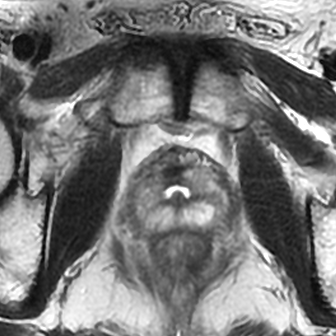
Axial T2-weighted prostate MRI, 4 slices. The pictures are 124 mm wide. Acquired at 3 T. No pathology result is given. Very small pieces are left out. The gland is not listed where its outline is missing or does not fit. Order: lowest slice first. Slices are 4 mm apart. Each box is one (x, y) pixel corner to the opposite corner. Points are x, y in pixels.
Picture 1, apex. Prostate: box (124, 143) to (238, 246).
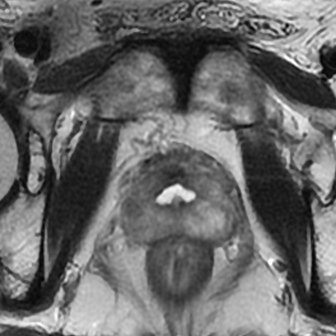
Picture 2, mid-gland. Position of the prostate: box (124, 145) to (241, 244). Lesion 1 lies in the right anterior central gland: (173, 174). Lesion 2 lies in the right posterior peripheral zone: (135, 210).
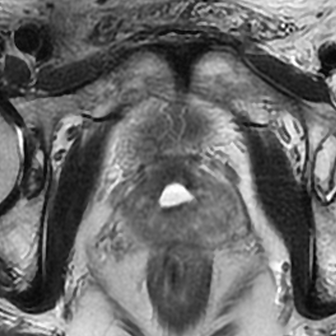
Picture 3, mid-gland. Position of the prostate: box (124, 154) to (252, 251). Lesion 1 (right anterior central gland): (156, 180).
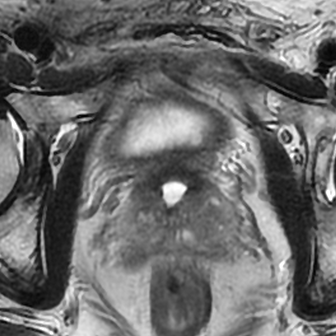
Picture 4. Position of the prostate: box (102, 158) to (247, 264). Lesion 1 (right anterior gland): (144, 196).
Summary: Largest cross-section on picture 4: 53 x 39 mm (transverse x anteroposterior). Lesion 1 is in the right anterior gland, on pictures 2 to 4, largest on picture 4 (15 x 14 mm), about 1.5 mL; hypointense to the adjacent tissue on picture 4. Lesion 2 is in the right posterior peripheral zone, mid-gland, on picture 2 (9 x 7 mm), about 0.2 mL; mildly hypointense to the adjacent tissue.